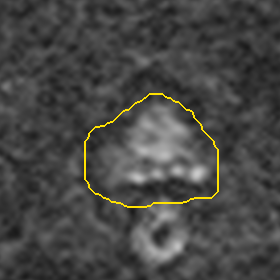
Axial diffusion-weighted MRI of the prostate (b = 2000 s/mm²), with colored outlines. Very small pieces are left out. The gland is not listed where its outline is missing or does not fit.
- The yellow line outlines the prostate gland.